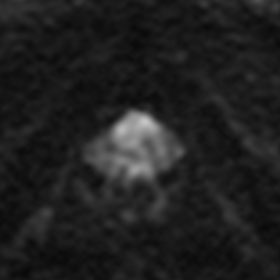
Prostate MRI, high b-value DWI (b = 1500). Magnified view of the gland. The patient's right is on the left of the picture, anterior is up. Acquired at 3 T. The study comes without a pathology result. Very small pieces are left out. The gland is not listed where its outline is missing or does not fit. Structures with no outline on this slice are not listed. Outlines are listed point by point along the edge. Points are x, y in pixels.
Prostate gland: outline 120,99 154,100 195,134 194,158 161,187 99,191 68,160 68,137 85,131. The lesion is in the anterior gland on both sides of the midline, at outline 128,104 146,104 165,116 165,135 138,158 113,154 101,145 101,127. It takes up about 30% of the gland's cross-section. It is markedly hyperintense to the adjacent prostate tissue.